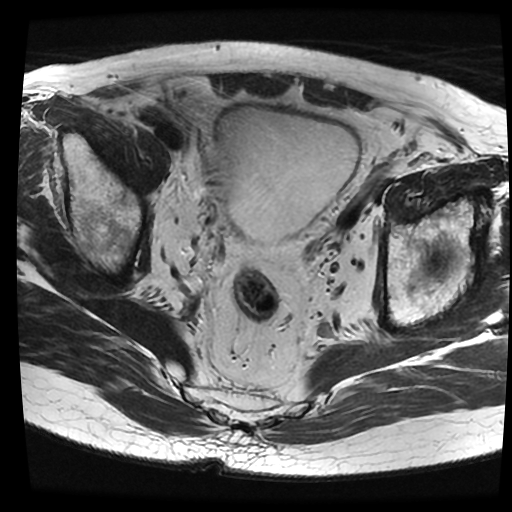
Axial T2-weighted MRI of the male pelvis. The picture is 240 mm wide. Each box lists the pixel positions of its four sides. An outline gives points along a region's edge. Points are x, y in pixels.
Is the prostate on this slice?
No. The slice lies above the base of the gland.